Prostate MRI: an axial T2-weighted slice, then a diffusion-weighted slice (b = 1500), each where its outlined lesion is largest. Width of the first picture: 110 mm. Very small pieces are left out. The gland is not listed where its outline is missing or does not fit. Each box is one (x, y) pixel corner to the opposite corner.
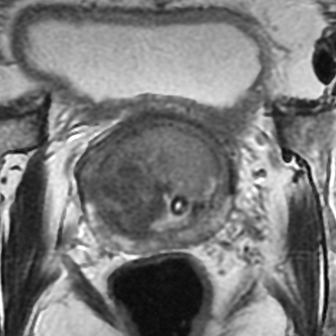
T2: lesion at box (117, 125) to (222, 203).
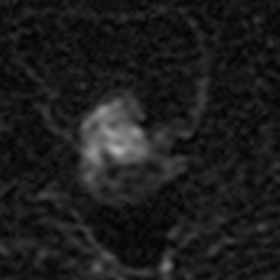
DWI: lesion at box (84, 105) to (175, 180).
The lesion outlined on T2 is in the left anterior gland, crossing the midline and measures 37 x 21 mm. The lesion outlined on DWI is in the gland on both sides of the midline.